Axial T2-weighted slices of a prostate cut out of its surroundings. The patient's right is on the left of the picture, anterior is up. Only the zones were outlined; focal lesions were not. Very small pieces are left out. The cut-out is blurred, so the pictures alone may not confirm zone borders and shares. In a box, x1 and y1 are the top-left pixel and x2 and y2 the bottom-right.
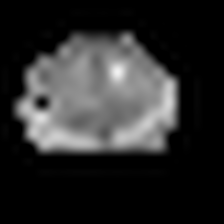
Picture 1. The central gland is at box x1=37 y1=33 x2=165 y2=129.
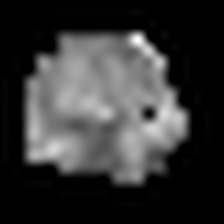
Picture 2. Position of the central gland: box x1=37 y1=33 x2=166 y2=140.
The prostate has its largest area on picture 2. About 60% of the outlined gland is central gland. The peripheral zone accounts for about 40% of the outlined gland volume.